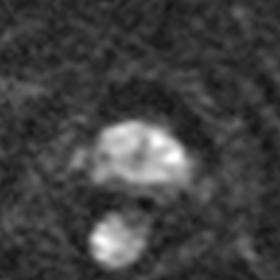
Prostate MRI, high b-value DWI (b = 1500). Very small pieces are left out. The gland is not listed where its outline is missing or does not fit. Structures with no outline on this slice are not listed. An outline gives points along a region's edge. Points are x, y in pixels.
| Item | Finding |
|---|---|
| Prostate | outline (116, 92) (155, 92) (184, 101) (208, 144) (208, 176) (198, 193) (97, 193) (75, 176) (68, 148) (91, 113) |
| Lesion | none outlined |